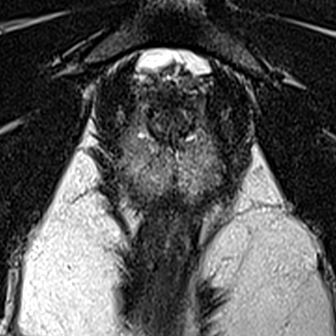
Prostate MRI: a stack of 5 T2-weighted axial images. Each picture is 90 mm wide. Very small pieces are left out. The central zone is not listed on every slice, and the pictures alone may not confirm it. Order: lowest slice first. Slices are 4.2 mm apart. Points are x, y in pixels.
Picture 1. The peripheral zone (PZ) is at (151, 168).
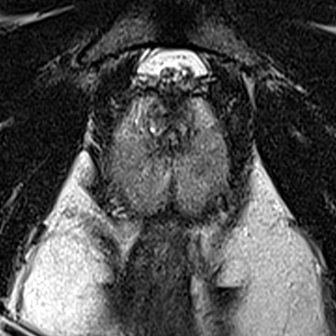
Picture 2. The peripheral zone (PZ) lies on both sides: on the right at (144, 177); on the left at (201, 179).
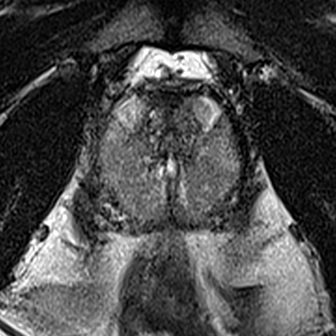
Picture 3. The peripheral zone (PZ) lies on both sides: on the right at (136, 180); on the left at (209, 185).
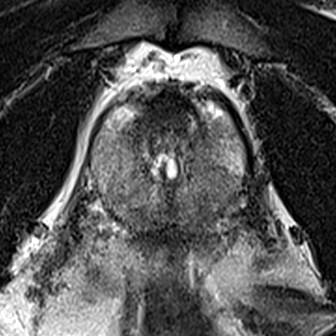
Picture 4. The peripheral zone (PZ) lies on both sides: on the right at (135, 201); on the left at (213, 181).
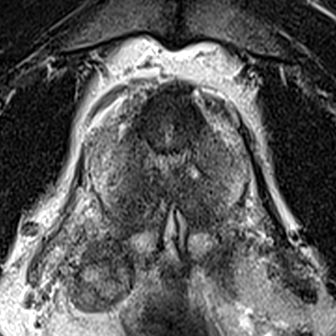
Picture 5. The central zone (CZ) is at (198, 194).
- At its widest (picture 4) the gland measures 42 mm transverse by 36 mm anteroposterior.
- About 15% of the outlined gland is transition zone.